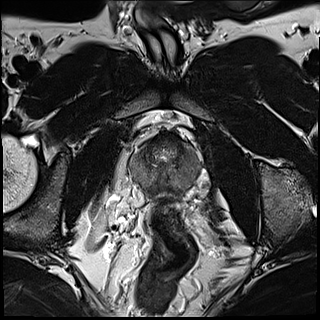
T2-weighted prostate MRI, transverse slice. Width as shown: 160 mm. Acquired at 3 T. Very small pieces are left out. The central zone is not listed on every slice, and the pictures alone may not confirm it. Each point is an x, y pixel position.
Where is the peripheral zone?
(144, 174); (186, 176).
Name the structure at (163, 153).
The transition zone.
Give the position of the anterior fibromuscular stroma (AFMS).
(172, 137).